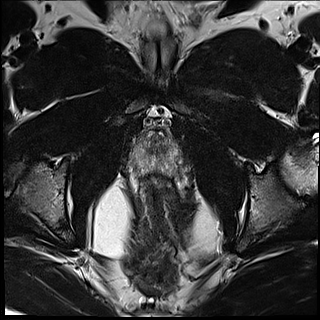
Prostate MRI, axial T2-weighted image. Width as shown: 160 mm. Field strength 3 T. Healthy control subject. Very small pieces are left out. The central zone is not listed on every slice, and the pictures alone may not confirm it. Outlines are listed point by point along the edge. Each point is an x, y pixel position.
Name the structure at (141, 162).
The peripheral zone (PZ).
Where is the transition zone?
Outline 144,131 163,133 170,141 169,150 163,154 149,153 144,150 138,142 139,135.
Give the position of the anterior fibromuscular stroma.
Outline 150,128 160,128 164,131 159,132 148,131.